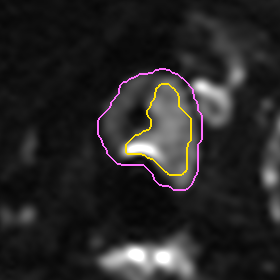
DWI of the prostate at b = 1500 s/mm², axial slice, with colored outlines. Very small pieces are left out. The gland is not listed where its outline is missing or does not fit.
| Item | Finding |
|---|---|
| Magenta | prostate |
| Yellow | a lesion in the left side of the gland, crossing the midline |
Relative to the tissue around it, the lesion is markedly hyperintense.